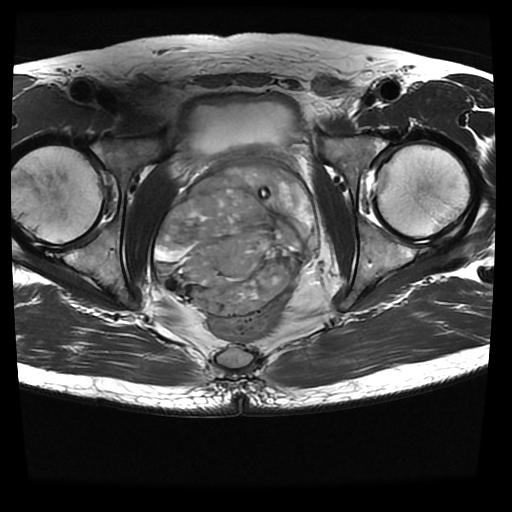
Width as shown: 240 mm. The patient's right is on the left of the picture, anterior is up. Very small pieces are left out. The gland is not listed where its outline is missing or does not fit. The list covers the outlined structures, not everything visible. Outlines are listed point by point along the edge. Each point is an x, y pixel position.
Findings: Prostate MRI, axial T2-weighted image. This slice is at the mid-gland. Position of the prostate gland: outline 230,161 264,162 296,177 317,207 317,229 308,264 280,301 257,316 222,321 191,310 157,288 152,258 160,223 191,182. The lesion lies in the gland on both sides of the midline: outline 226,170 246,177 268,205 297,219 302,230 301,272 270,304 237,317 219,316 180,300 157,273 162,230 172,213 199,180. It measures 71 x 64 mm. It occupies about 75% of the gland on this slice. The gland measures 77 mm transverse by 75 mm anteroposterior on this slice.